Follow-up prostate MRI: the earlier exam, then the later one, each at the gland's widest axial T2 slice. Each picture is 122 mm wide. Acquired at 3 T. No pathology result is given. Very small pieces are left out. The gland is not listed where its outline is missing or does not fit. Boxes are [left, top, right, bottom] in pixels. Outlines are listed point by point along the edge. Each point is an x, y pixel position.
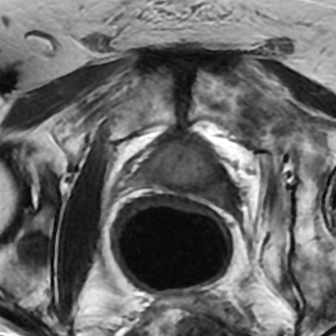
Position of the prostate: outline 176,128 193,130 210,140 217,158 237,181 240,214 245,221 234,221 220,209 180,191 117,193 123,177 132,172 154,140.
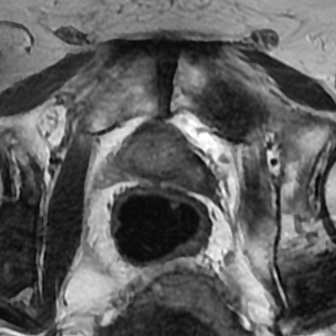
Position of the prostate: box [112, 119, 229, 207].
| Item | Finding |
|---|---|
| Gland cross-section | 46 x 34 mm, then 42 x 32 mm (transverse x anteroposterior) |